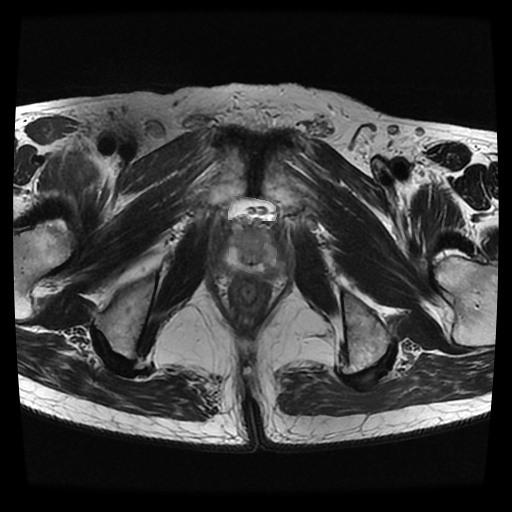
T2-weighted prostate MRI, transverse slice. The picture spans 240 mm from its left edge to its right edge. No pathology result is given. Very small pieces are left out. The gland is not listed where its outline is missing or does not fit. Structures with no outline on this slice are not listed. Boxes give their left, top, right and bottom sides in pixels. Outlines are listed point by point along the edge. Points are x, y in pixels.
The slice passes through the prostate at the apex. Prostate: box left=228, top=217, right=278, bottom=276. Periprostatic adipose tissue: outline (240, 194) (272, 201) (277, 206) (276, 222) (251, 221) (243, 218) (227, 221) (231, 198). It lies anterior to the gland. Anterior midline fat thickness: 11 mm. The lesion is in the gland on both sides of the midline, at box left=239, top=227, right=265, bottom=254. It measures 15 x 12 mm. It occupies about 25% of the gland on this slice.